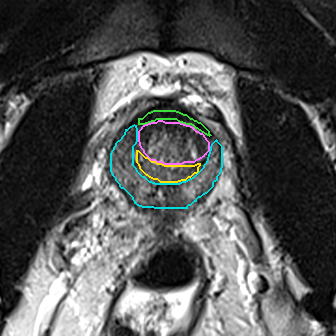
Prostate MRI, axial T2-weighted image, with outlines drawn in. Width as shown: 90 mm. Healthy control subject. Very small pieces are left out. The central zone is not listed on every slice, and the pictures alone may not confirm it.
- The green line outlines the anterior fibromuscular stroma (AFMS).
- Outlined in yellow: the central zone (CZ).
- Cyan: the peripheral zone.
- The magenta line outlines the transition zone.
The gland measures 31 mm transverse by 27 mm anteroposterior on this slice. The transition zone makes up about 30% of the gland's cross-section.